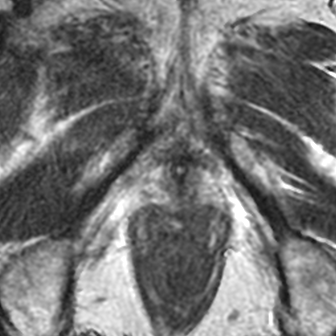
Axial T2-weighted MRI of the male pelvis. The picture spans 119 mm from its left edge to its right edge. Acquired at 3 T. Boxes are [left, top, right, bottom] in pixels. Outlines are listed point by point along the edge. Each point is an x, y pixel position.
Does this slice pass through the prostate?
This slice does not pass through the prostate. The slice lies below the apex of the gland.